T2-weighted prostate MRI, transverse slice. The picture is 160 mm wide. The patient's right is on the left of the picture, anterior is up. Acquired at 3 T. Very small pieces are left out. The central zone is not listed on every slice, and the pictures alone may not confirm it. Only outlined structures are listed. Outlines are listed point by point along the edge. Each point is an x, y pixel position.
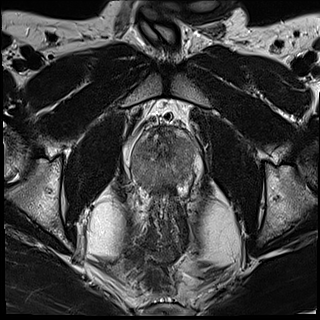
Peripheral zone (PZ): right part outline (142, 134) (149, 135) (147, 155) (157, 170) (157, 176) (148, 189) (140, 186) (133, 176) (135, 147); left part outline (181, 133) (187, 136) (194, 150) (194, 160) (185, 184) (180, 184) (170, 172) (170, 164) (178, 157) (179, 150) (174, 134). Transition zone (TZ): outline (162, 135) (173, 137) (177, 145) (177, 156) (171, 164) (157, 164) (148, 154) (149, 142). Position of the anterior fibromuscular stroma: outline (158, 127) (171, 127) (174, 132) (165, 132) (156, 135) (152, 131). On this slice the prostate is 30 mm wide and 31 mm front to back.